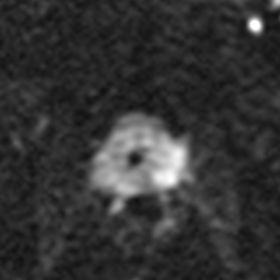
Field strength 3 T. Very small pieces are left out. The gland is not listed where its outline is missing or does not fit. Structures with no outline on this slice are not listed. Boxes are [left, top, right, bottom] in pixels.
DWI of the prostate at b = 1500 s/mm², axial slice. Prostate gland: box [83, 106, 198, 208]. The lesion is in the left side of the gland, at box [146, 134, 191, 190]. Relative to the tissue around it, it is hyperintense.